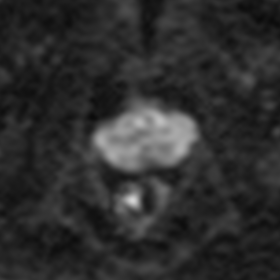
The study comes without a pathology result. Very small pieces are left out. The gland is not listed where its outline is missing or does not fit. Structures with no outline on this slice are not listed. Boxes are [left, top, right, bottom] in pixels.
DWI of the prostate at b = 1500 s/mm², axial slice. Position of the prostate: box [91, 98, 201, 176]. No lesion is outlined on this slice.